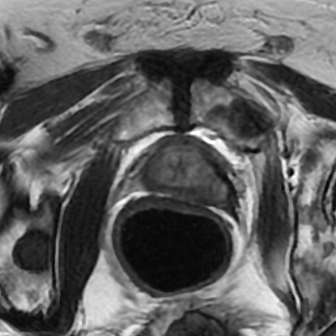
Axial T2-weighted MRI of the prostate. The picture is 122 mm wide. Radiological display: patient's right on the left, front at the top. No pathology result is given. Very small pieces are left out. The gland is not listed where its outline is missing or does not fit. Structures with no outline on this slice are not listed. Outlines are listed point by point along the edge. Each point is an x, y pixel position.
Findings: The slice passes through the prostate at the mid-gland. Prostate gland: outline 168,137 209,144 228,164 236,218 160,191 121,192 129,164. Periprostatic adipose tissue, in 2 parts: outline 159,132 172,132 172,137 161,140 142,154 113,188 112,179 126,146 136,138; outline 195,125 211,125 223,134 236,151 260,157 264,164 264,175 262,186 256,194 247,196 240,191 232,170 220,161 214,150 188,137 189,130. It lies on both sides of the gland. The lesion (left side of the gland): outline 203,147 215,155 227,173 231,210 185,196 177,189. Size on this slice: 25 x 18 mm. It occupies about 35% of the gland on this slice. Relative to the tissue around it, it is mildly hypointense. The gland measures 42 mm transverse by 29 mm anteroposterior on this slice.